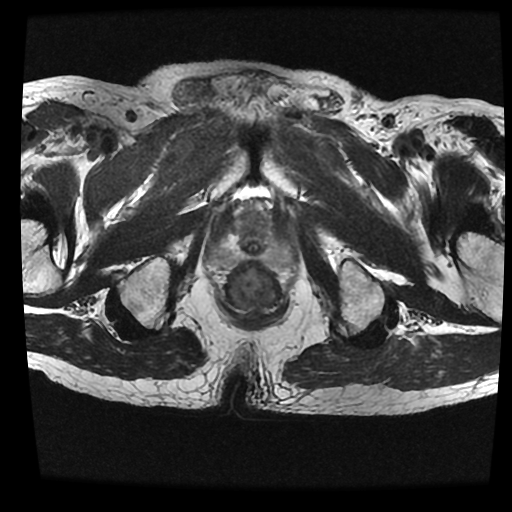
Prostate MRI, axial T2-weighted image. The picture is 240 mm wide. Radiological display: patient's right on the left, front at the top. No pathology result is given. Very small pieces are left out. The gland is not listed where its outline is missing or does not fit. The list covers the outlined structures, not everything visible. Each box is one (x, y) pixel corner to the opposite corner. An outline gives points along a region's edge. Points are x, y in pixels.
Prostate gland: box (207, 200) to (297, 270). The periprostatic fat is at outline 253,181 255,183 267,184 280,196 280,200 260,197 228,204 224,203 225,194 236,183. It is outlined anterior to the prostate. Anterior midline fat thickness: 8 mm. The lesion lies in the midline anterior gland: box (238, 212) to (267, 237). It measures 15 x 11 mm.